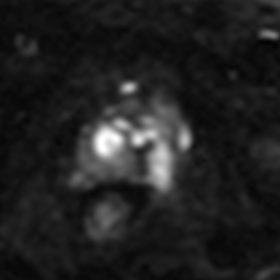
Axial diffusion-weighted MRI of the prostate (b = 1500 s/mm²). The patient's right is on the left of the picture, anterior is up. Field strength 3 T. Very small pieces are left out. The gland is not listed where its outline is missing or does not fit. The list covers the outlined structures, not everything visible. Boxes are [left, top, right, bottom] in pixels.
The prostate gland is at box [59, 80, 199, 196]. The lesion (left side of the gland): box [138, 101, 182, 189]. It takes up about 25% of the gland's cross-section. Relative to the tissue around it, it is markedly hyperintense.